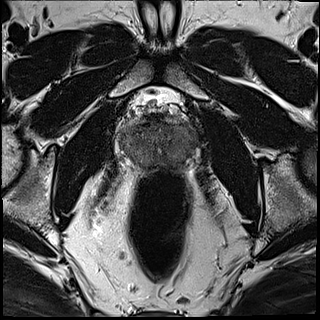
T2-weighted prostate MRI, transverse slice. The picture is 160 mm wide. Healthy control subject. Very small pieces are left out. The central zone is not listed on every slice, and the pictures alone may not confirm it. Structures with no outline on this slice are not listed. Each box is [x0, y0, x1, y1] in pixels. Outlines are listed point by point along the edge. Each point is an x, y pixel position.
- The peripheral zone lies on both sides: on the right at box [120, 121, 152, 166]; on the left at box [165, 120, 189, 162].
- The transition zone (TZ) is at box [146, 124, 174, 149].
- Central zone (CZ): outline 160,154 169,156 176,164 171,167 155,167 149,170 148,167.
- Anterior fibromuscular stroma: box [145, 116, 167, 124].